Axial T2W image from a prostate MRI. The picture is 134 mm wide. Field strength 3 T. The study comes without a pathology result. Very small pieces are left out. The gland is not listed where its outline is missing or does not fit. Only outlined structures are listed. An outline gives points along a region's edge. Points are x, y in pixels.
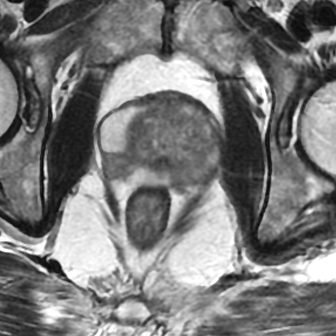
The slice passes through the prostate at the mid-gland. Position of the prostate: outline (160, 88) (182, 89) (217, 110) (226, 135) (218, 168) (179, 189) (107, 184) (96, 165) (101, 117) (119, 102). Central gland: outline (166, 96) (204, 108) (218, 135) (213, 156) (193, 169) (156, 169) (134, 140) (133, 118). Periprostatic fat: outline (146, 50) (161, 57) (186, 50) (212, 63) (223, 94) (222, 120) (204, 95) (183, 87) (155, 88) (128, 96) (97, 118) (100, 97) (114, 68) (127, 56). It is outlined anterior to the prostate. The lesion is in the right posterior peripheral zone, at outline (121, 148) (135, 149) (140, 167) (130, 176) (107, 178) (101, 155). Size on this slice: 16 x 11 mm. Relative to the tissue around it, it is mildly hypointense. About 45% of the gland's area here is central gland.